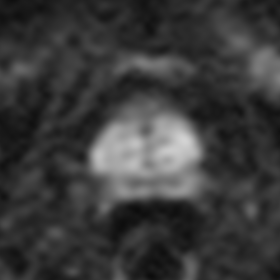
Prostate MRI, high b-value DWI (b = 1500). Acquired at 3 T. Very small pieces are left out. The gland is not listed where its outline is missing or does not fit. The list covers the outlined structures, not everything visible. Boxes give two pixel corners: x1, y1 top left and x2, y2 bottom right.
- The prostate gland is at box x1=75 y1=74 x2=215 y2=204.
- This slice has no outlined lesion.